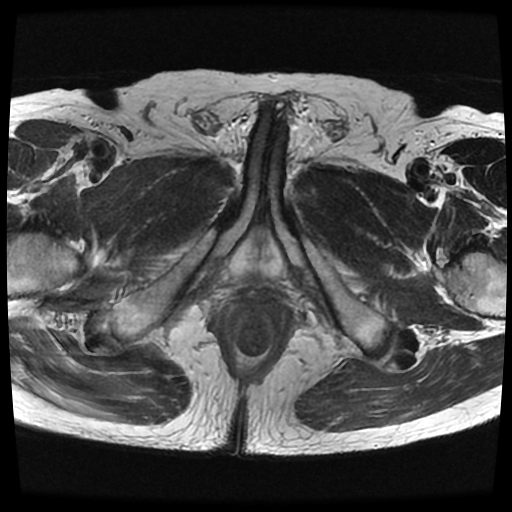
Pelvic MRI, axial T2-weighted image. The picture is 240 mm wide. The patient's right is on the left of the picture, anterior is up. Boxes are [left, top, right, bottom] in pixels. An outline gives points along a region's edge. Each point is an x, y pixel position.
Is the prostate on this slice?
This slice does not pass through the prostate. The slice lies below the apex of the gland.